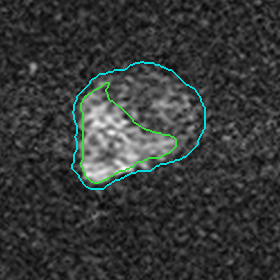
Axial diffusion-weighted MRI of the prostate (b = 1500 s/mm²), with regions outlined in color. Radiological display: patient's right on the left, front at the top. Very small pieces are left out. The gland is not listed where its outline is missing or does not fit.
{"cyan": "prostate gland", "green": "a lesion in the right side of the gland, crossing the midline"}